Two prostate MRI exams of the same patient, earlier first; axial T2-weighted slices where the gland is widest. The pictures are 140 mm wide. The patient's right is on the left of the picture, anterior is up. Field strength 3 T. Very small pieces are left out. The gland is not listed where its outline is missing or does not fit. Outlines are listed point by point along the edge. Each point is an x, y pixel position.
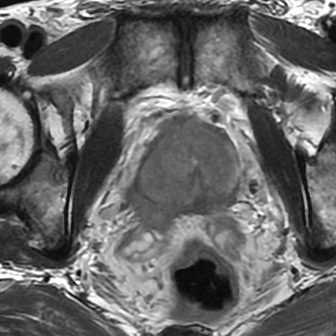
Prostate: outline 181,114 216,123 234,137 246,163 245,185 228,211 186,222 172,240 155,242 128,219 121,197 155,134.
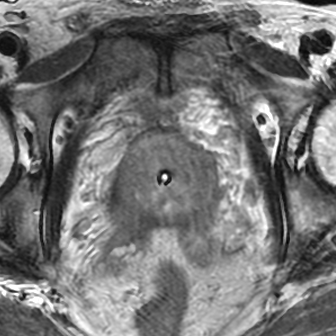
The prostate is at outline 153,127 176,127 216,149 230,180 228,203 203,236 168,232 132,254 114,256 105,250 110,232 103,215 105,185 131,139.
The gland's cross-section measures 52 x 52 mm on the earlier exam and 52 x 53 mm (transverse x anteroposterior) on the later one.